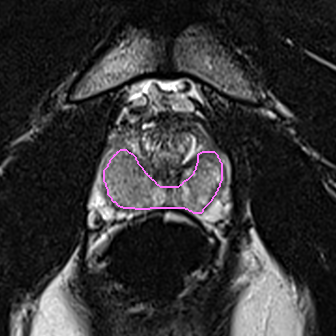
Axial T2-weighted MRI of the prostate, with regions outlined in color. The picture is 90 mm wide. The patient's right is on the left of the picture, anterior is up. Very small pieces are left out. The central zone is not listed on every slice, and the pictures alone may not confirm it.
Magenta: the peripheral zone (PZ).